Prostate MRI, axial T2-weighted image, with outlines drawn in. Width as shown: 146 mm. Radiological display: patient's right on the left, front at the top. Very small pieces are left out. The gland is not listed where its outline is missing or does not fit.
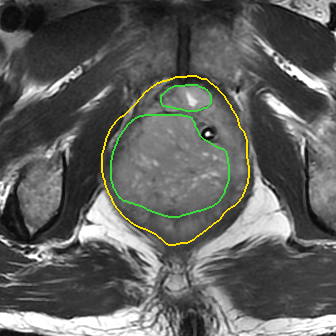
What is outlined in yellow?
The prostate gland.
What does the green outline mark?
A lesion in the gland on both sides of the midline, in 2 parts on this slice.